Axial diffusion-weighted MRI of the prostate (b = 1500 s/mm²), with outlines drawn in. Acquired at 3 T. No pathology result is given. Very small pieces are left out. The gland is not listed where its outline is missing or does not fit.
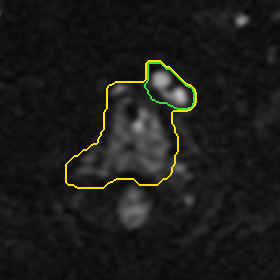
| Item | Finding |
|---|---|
| Yellow | prostate gland |
| Green | a lesion in the left anterior gland |
Relative to the tissue around it, the lesion is hyperintense.